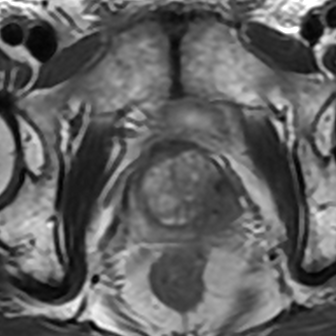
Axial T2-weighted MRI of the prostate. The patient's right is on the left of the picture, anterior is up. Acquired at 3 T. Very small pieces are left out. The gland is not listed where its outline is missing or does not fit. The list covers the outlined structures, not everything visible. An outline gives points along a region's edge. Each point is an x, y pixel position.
Position of the prostate gland: outline 160,138 201,140 242,177 249,210 221,249 164,249 131,232 124,174. Central gland: outline 172,149 200,150 222,166 182,229 147,219 131,188 150,158. The periprostatic fat is at outline 202,88 232,98 243,112 287,209 292,224 289,242 282,243 264,225 243,176 224,154 196,138 166,135 146,142 130,158 124,171 124,201 114,230 97,254 87,255 84,238 98,203 110,144 124,116 146,96. It lies anterior to and on both sides of the gland. Its area is about 1.1 times that of the gland on this slice. The lesion (left posterior peripheral zone): outline 219,178 233,188 236,213 226,227 211,233 197,233 191,227 191,217 201,209 203,198. It is hypointense to the adjacent prostate tissue. The central gland makes up about 45% of the gland's cross-section.